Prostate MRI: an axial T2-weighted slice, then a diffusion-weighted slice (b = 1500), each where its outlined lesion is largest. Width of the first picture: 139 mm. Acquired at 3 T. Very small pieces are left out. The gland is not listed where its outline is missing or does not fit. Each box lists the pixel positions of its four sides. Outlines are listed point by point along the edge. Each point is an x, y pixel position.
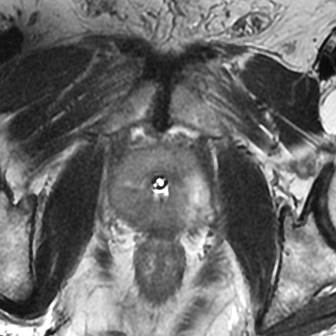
T2: lesion at outline (158, 143) (185, 150) (196, 161) (197, 171) (188, 178) (176, 180) (179, 175) (176, 165) (158, 162) (143, 173) (141, 180) (145, 193) (168, 217) (167, 228) (153, 233) (135, 227) (117, 210) (110, 192) (110, 178) (122, 155).
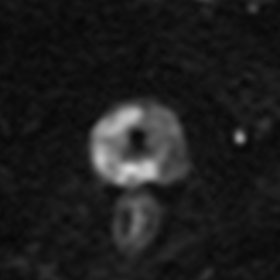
DWI: lesion at box left=92, top=102, right=161, bottom=183.
The lesion outlined on T2 is in the right side of the gland, crossing the midline and measures 38 x 32 mm. The lesion outlined on DWI is in the right side of the gland, crossing the midline. It is markedly hyperintense on DWI.